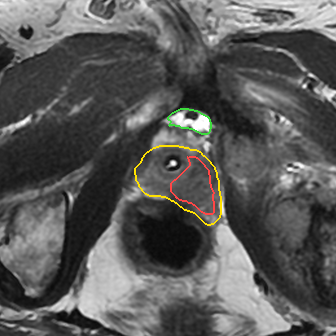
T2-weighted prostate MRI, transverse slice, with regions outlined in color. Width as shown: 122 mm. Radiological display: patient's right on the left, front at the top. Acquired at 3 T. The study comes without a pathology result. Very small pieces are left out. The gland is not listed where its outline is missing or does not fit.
- The green line outlines the periprostatic adipose tissue.
- Outlined in yellow: the prostate.
- The red line outlines a lesion in the left side of the gland.
Level: apex.